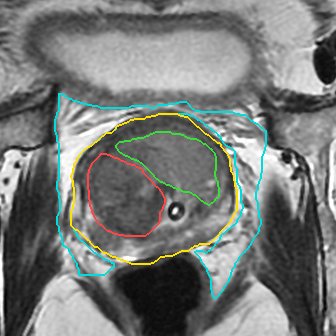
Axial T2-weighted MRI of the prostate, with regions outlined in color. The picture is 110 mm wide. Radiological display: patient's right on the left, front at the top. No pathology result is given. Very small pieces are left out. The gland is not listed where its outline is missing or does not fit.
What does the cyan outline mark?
The periprostatic fat.
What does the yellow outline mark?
The prostate gland.
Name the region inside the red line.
The central gland.
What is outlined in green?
A lesion in the left anterior gland, crossing the midline.
The slice passes through the prostate at the mid-gland. The central gland makes up about 25% of the gland's cross-section.